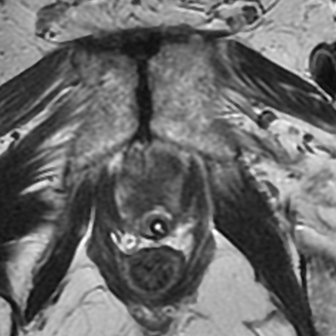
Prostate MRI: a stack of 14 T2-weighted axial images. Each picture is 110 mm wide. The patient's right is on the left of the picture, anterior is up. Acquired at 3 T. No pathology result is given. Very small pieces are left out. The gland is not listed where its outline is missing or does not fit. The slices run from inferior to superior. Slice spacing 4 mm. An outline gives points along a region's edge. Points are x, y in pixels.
Picture 1, apex. Position of the prostate gland: outline (137, 150) (168, 150) (176, 159) (183, 218) (170, 237) (135, 233) (118, 216) (111, 180) (122, 158).
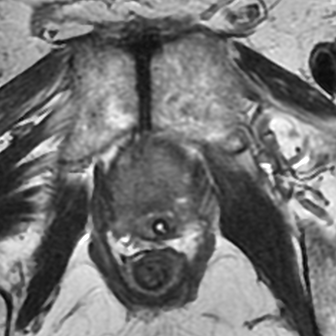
Picture 2, apex. Position of the prostate gland: outline (144, 135) (177, 141) (203, 169) (209, 219) (191, 238) (124, 244) (99, 227) (106, 165).
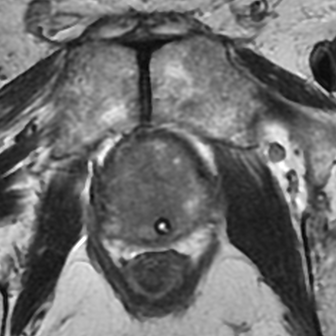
Picture 3, apex. Prostate gland: outline (129, 133) (175, 136) (207, 172) (210, 216) (181, 244) (136, 250) (100, 224) (97, 175) (112, 144).
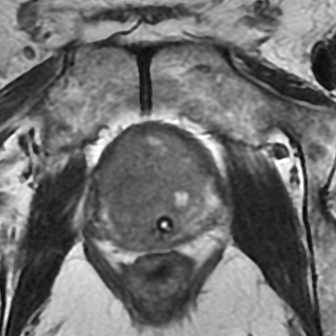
Picture 4, apex. Prostate gland: outline (137, 124) (164, 124) (209, 152) (220, 216) (199, 235) (154, 249) (118, 249) (102, 227) (97, 180) (104, 146). Lesion 1 is in the left anterior gland, crossing the midline, at outline (139, 127) (165, 131) (191, 145) (206, 165) (208, 189) (193, 193) (180, 180) (159, 176) (152, 164) (137, 157) (131, 140).
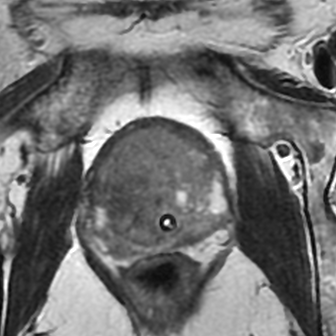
Picture 5, mid-gland. The prostate gland is at outline (152, 117) (190, 126) (209, 142) (227, 181) (228, 212) (193, 247) (113, 256) (91, 228) (97, 156) (117, 133). Lesion 1 is in the left anterior gland, at outline (154, 126) (169, 128) (186, 136) (201, 151) (207, 159) (204, 167) (207, 180) (205, 193) (195, 193) (179, 186) (167, 167) (146, 147) (148, 133). Lesion 2 is in the right posterior gland, at outline (119, 210) (144, 216) (164, 235) (167, 247) (146, 248) (126, 242) (108, 223).
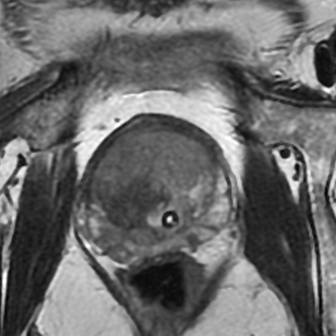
Picture 6, mid-gland. Position of the prostate gland: outline (144, 120) (183, 120) (219, 149) (227, 167) (226, 224) (194, 250) (111, 262) (82, 241) (79, 213) (95, 150). Lesion 1 lies in the left anterior gland: outline (170, 143) (202, 146) (214, 160) (213, 171) (194, 187) (152, 173) (151, 160). Lesion 2 (right posterior gland): outline (92, 199) (118, 223) (144, 227) (165, 239) (132, 249) (125, 255) (112, 255) (88, 237) (87, 210).
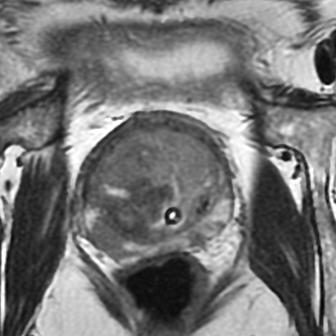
Picture 7, mid-gland. Position of the prostate gland: outline (151, 117) (191, 118) (229, 152) (233, 193) (226, 220) (212, 237) (171, 252) (114, 256) (91, 242) (81, 225) (75, 190) (82, 163) (104, 137). Lesion 1 lies in the left anterior gland: outline (156, 128) (183, 128) (209, 140) (224, 158) (219, 184) (188, 193) (153, 184) (135, 134).
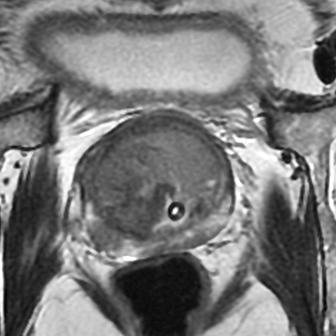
Picture 8, mid-gland. The prostate gland is at outline (158, 114) (188, 117) (220, 144) (237, 211) (210, 243) (131, 264) (103, 252) (71, 226) (71, 175) (79, 156) (106, 134). Lesion 1 lies in the left anterior gland, crossing the midline: outline (155, 131) (197, 138) (213, 149) (220, 187) (220, 197) (213, 204) (208, 206) (189, 193) (160, 183) (141, 164) (114, 148) (119, 141).
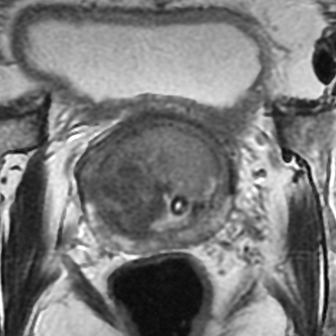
Picture 9, mid-gland. The prostate gland is at outline (141, 114) (186, 117) (230, 149) (237, 214) (203, 247) (127, 253) (105, 248) (88, 229) (73, 189) (75, 169) (92, 146). Lesion 1 lies in the left anterior gland, crossing the midline: outline (145, 124) (181, 126) (210, 141) (223, 179) (217, 193) (200, 204) (183, 200) (116, 145).
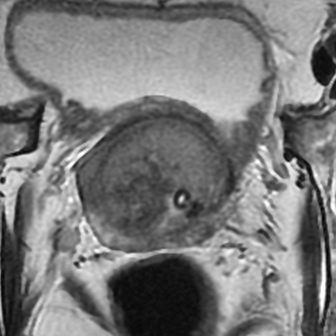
Picture 10, mid-gland. Position of the prostate gland: outline (153, 110) (179, 110) (215, 128) (234, 159) (237, 188) (223, 223) (201, 246) (121, 257) (94, 236) (73, 195) (73, 166) (119, 123). Lesion 1 lies in the left anterior gland: outline (156, 115) (201, 131) (229, 160) (224, 194) (211, 206) (200, 206) (143, 143) (143, 128).
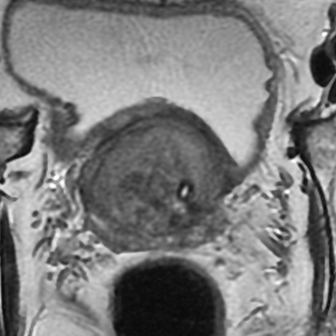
Picture 11, base. The prostate gland is at outline (157, 111) (186, 117) (214, 139) (226, 202) (198, 243) (122, 257) (84, 225) (74, 171) (95, 145). Lesion 1 (left anterior gland): outline (153, 124) (176, 125) (186, 130) (213, 160) (216, 185) (208, 212) (199, 212) (200, 188) (194, 179) (194, 172) (184, 161) (183, 154).
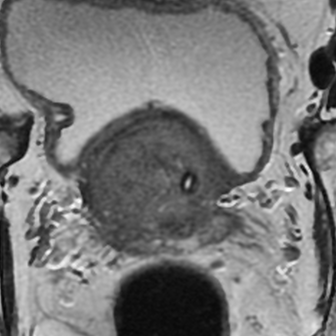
Picture 12, base. Prostate gland: outline (165, 109) (200, 136) (206, 188) (183, 226) (147, 237) (98, 214) (85, 195) (84, 174) (88, 157) (134, 121).
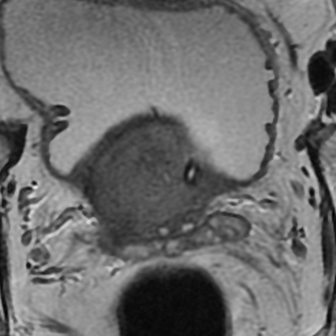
Picture 13, base. Prostate gland: outline (164, 118) (194, 142) (206, 186) (172, 224) (108, 225) (87, 203) (97, 153) (116, 136).
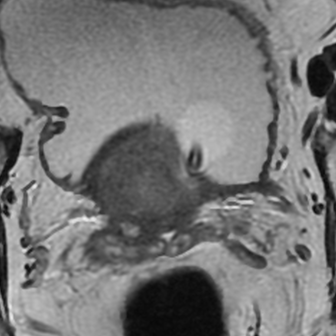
Picture 14, base. Position of the prostate gland: outline (134, 146) (157, 147) (178, 160) (185, 196) (170, 215) (120, 217) (100, 191) (103, 166).
- Prostate: 53 mm transverse, 48 mm anteroposterior, 56 mm craniocaudal; outlined volume about 78 mL.
- Lesion 1: left anterior gland, crossing the midline, apex to base, outlined on pictures 4 to 11, largest on picture 9 (37 x 21 mm), about 12 mL.
- Lesion 2: right posterior gland, mid-gland, outlined on pictures 5 to 6, largest on picture 6 (28 x 14 mm), about 1.4 mL.